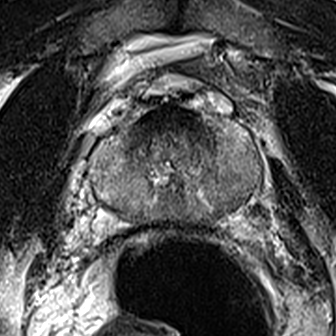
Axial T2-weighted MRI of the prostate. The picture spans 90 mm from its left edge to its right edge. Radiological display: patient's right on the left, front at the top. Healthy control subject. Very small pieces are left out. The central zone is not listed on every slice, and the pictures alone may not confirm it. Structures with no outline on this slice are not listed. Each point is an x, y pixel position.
The peripheral zone (PZ) lies on both sides: on the right at (121, 186); on the left at (231, 186). The transition zone (TZ) is at (177, 153). Central zone: (170, 205). Position of the anterior fibromuscular stroma (AFMS): (160, 116). The peripheral zone has higher T2 signal than the transition zone.